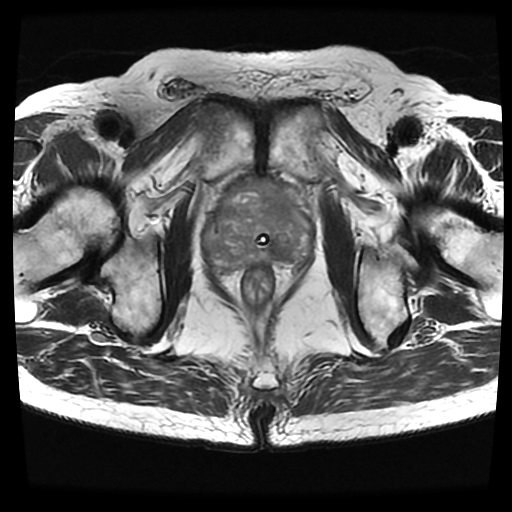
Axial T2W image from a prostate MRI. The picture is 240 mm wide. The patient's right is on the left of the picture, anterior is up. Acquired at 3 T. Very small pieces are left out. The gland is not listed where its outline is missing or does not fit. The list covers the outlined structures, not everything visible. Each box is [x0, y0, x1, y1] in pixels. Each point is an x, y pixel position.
{"prostate": "box [197, 171, 315, 273]", "lesion 1": "left anterior gland, crossing the midline; (274, 201); 31 x 17 mm; mildly hypointense to the adjacent tissue", "lesion 2": "left posterior gland; (282, 250); 19 x 14 mm; mildly hypointense to the adjacent tissue"}